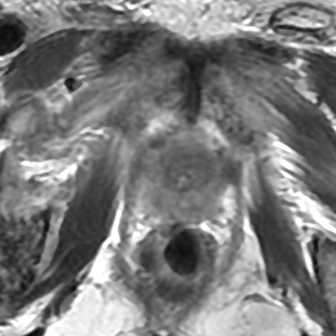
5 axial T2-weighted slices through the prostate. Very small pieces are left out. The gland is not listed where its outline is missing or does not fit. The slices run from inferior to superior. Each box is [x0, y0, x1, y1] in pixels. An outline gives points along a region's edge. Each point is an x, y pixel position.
Picture 1, apex. The central gland is at box [159, 142, 218, 196].
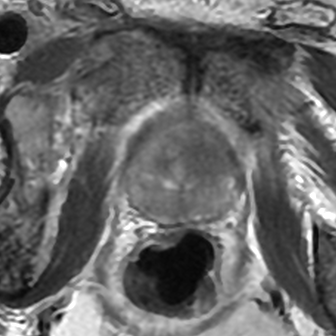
Picture 2, mid-gland. The central gland is at box [143, 130, 229, 192].
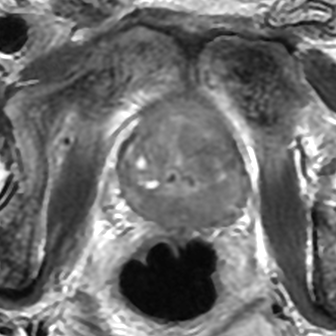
Picture 3, mid-gland. Lesion 1 lies in the left side of the gland: outline 191,114 227,161 235,189 227,211 211,223 177,221 164,215 172,199 199,185 195,165 183,147 183,129.
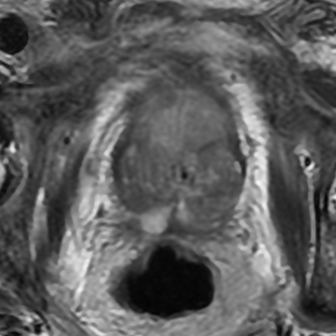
Picture 4, mid-gland. Lesion 1 lies in the left side of the gland: box [176, 133, 239, 226]. Lesion 2 lies in the right posterior gland: box [123, 178, 156, 212].
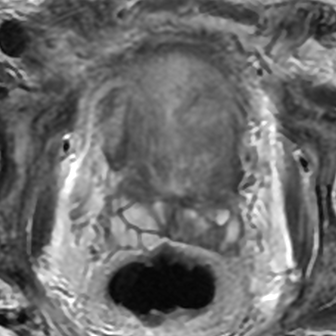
Picture 5. Lesion 1 (left side of the gland): box [151, 69, 237, 205].
The prostate has its largest area on picture 5. Lesion 1: left side of the gland, outlined on pictures 3 to 5, largest on picture 5. Lesion 2: right posterior gland, mid-gland, outlined on picture 4; mildly hypointense to the adjacent tissue.